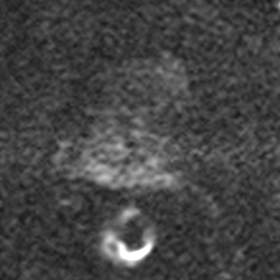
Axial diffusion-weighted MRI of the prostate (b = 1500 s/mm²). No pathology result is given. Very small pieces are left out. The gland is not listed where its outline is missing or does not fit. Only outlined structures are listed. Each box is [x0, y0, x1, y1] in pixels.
- Prostate gland: box [74, 111, 189, 193].
- This slice has no outlined lesion.